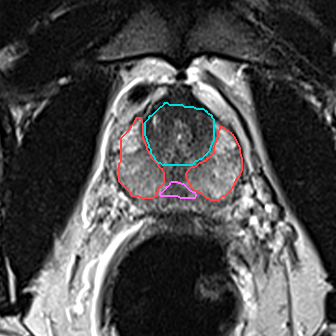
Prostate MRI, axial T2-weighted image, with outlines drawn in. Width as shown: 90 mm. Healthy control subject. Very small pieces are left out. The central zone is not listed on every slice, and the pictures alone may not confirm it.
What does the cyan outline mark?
The transition zone.
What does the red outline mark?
The peripheral zone (PZ).
The peripheral zone is hyperintense to the transition zone.